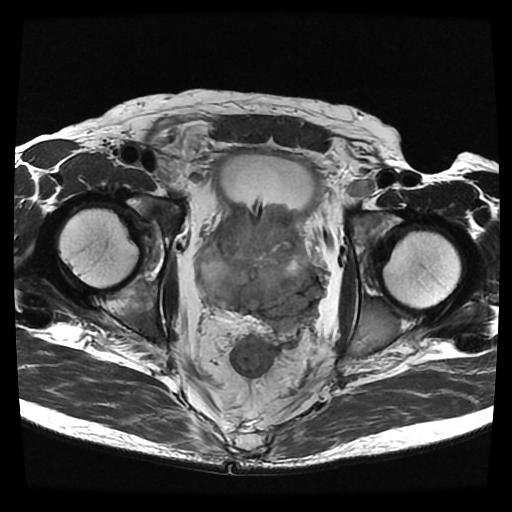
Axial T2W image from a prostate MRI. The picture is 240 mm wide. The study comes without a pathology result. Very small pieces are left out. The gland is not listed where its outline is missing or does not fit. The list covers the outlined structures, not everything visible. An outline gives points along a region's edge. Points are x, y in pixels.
{"level": "mid-gland", "prostate gland": "outline 251,207 299,217 315,244 324,279 324,309 316,330 303,340 279,343 251,320 216,313 203,303 196,257 219,225", "central gland": "outline 264,214 298,227 303,241 284,255 249,267 232,266 219,242 222,233", "periprostatic fat": "outline 212,176 216,177 218,194 217,218 214,228 208,234 209,238 198,250 192,263 193,277 204,312 204,331 195,352 195,362 190,364 187,345 181,331 178,279 182,253 191,232 196,196; outline 339,178 343,183 343,237 346,266 341,279 341,323 334,342 334,356 331,356 314,338 323,320 327,295 315,245 304,222 306,212 325,202 334,193; on both sides of the gland", "lesion": "left posterior peripheral zone; outline 287,254 308,257 321,289 316,324 294,336 281,336 265,320 244,316 238,301 240,287; 41 x 36 mm; about 35% of the gland's cross-section", "central gland share": "about 25% of the gland's area"}